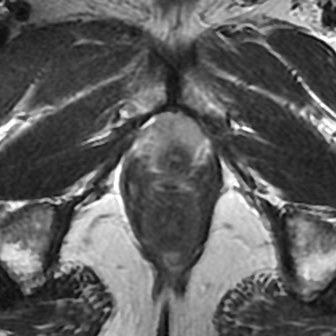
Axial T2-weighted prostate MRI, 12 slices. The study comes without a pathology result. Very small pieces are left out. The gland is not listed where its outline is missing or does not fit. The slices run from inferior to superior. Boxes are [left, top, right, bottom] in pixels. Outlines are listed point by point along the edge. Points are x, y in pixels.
Picture 1, apex. Lesion 1 (left anterior gland, crossing the midline): box [166, 114, 205, 149].
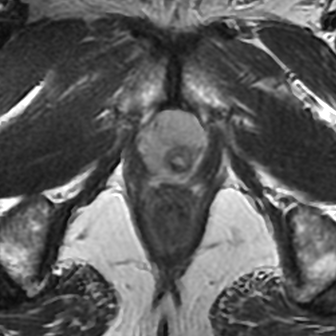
Picture 2, apex. Lesion 1 (anterior gland on both sides of the midline): box [151, 109, 208, 148].
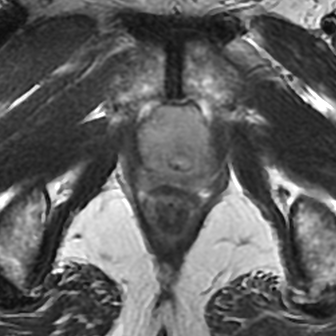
Picture 3, apex. Lesion 1 is in the gland on both sides of the midline, in 2 parts on this slice, at box [134, 164, 173, 191]; box [138, 102, 212, 159].
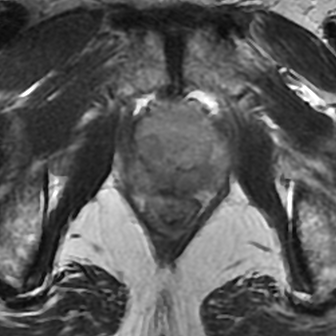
Picture 4, apex. Periprostatic adipose tissue: right part outline 154,84 163,85 162,94 147,104 136,117 130,117 130,100 133,93; left part outline 193,85 211,86 224,97 224,118 216,116 213,107 203,97 185,94 185,90. Lesion 1 (posterior gland on both sides of the midline): box [127, 133, 233, 202].
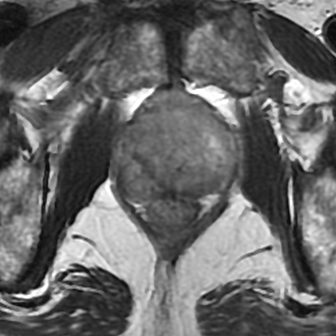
Picture 5, mid-gland. Periprostatic adipose tissue: right part outline 156,82 158,88 152,90 138,106 124,116 117,116 117,98 121,89 131,84; left part outline 207,80 220,81 232,90 243,103 247,114 247,125 244,130 237,130 212,104 196,93 196,84. Lesion 1 is in the right side of the gland, at box [114, 113, 172, 202].
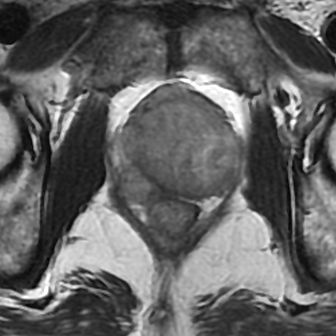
Picture 6, mid-gland. Periprostatic adipose tissue: outline 184,66 201,66 223,74 244,90 255,111 253,153 243,131 224,108 201,91 178,84 163,84 147,92 131,108 112,138 107,138 110,102 117,90 136,78 159,77. Lesion 1 lies in the right side of the gland: box [119, 117, 177, 208].
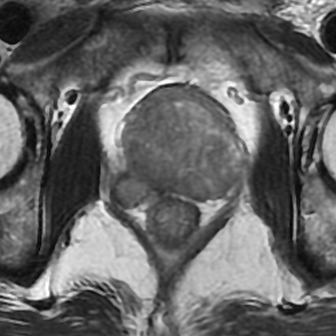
Picture 7, mid-gland. The periprostatic adipose tissue is at outline 135,57 165,65 192,59 231,63 245,78 263,115 257,165 242,120 218,98 194,86 176,84 143,97 123,118 119,139 124,168 113,177 103,202 98,160 103,92 110,76. Lesion 1 is in the right posterior gland, at box [114, 172, 153, 210]. Lesion 2 (right anterior gland): box [143, 100, 181, 145]. Lesion 3 is in the left posterior gland, at box [178, 167, 210, 203].
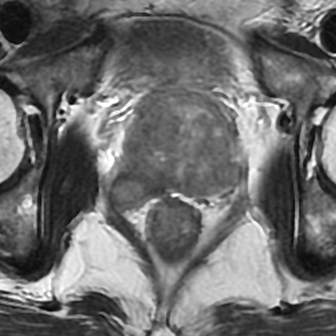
Picture 8, mid-gland. Periprostatic adipose tissue: right part outline 110,62 131,82 147,90 125,111 119,147 99,172 96,154 79,130 79,115; left part outline 245,76 253,78 280,105 279,127 283,132 278,164 273,168 264,198 258,206 252,203 256,162 248,134 233,103 221,97 226,88. Lesion 1 is in the right posterior gland, at box [110, 167, 161, 207]. Lesion 2 lies in the right anterior gland: box [139, 100, 180, 147]. Lesion 4 (left posterior gland): box [214, 159, 244, 188].
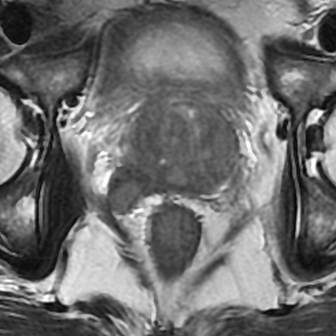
Picture 9, base. Periprostatic adipose tissue: right part box [64, 105, 130, 204]; left part box [236, 89, 287, 208]. Lesion 1 (right posterior gland): box [106, 161, 159, 216].
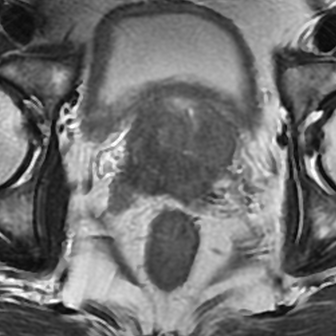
Picture 10, base. Periprostatic adipose tissue: right part box [63, 128, 123, 239]; left part box [233, 106, 284, 234]. Lesion 1 (right posterior gland): box [104, 160, 169, 218].
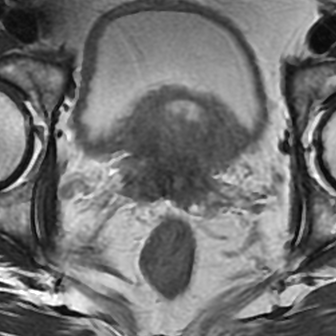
Picture 11, base. Lesion 1 is in the right posterior gland, at box [137, 163, 177, 204].
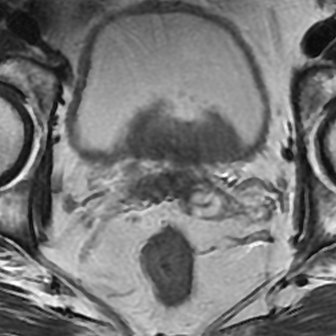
Picture 12. Lesion 1 (prostate region, mostly right of the midline): box [137, 169, 198, 206].
Lesion 1 is in the right side of the gland, crossing the midline, on pictures 1 to 12; mildly hypointense to the adjacent tissue on picture 5. Lesion 2: right anterior gland, mid-gland, outlined on pictures 7 to 8. Lesion 3 is in the left posterior gland, mid-gland, on picture 7. Lesion 4: left posterior gland, mid-gland, outlined on picture 8.